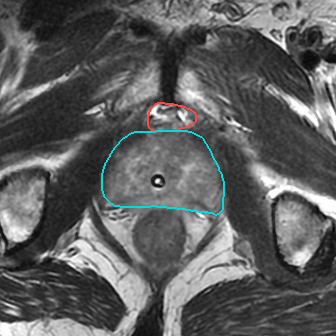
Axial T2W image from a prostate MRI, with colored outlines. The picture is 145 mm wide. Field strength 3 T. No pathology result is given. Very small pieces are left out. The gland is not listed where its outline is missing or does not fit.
The red line outlines the periprostatic adipose tissue. Outlined in cyan: the prostate.
This slice is at the apex.